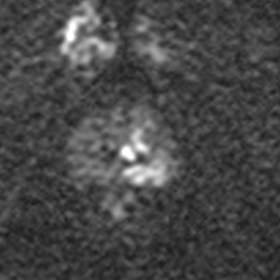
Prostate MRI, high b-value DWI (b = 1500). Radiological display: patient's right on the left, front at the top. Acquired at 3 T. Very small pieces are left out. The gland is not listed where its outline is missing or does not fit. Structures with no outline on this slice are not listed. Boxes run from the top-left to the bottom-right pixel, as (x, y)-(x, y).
{"prostate gland": "box (53, 96)-(191, 195)", "lesion": "left posterior gland; box (122, 145)-(180, 184); markedly hyperintense to the adjacent tissue"}